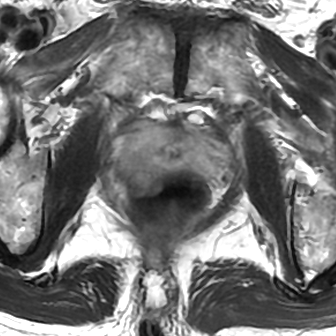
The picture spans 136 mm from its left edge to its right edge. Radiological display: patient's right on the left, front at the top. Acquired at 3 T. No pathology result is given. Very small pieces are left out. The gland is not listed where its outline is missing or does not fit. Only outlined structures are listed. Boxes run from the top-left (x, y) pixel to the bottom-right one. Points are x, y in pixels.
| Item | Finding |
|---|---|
| Study | T2-weighted prostate MRI, transverse slice |
| Prostate | box (108, 114) to (238, 213) |
| Periprostatic fat | (153, 101); anterior to the gland; 9 mm thick in the anterior midline |
| Lesion | right side of the gland; box (114, 144) to (174, 204); 27 x 21 mm; about 25% of the gland's cross-section; mildly hypointense to the adjacent tissue |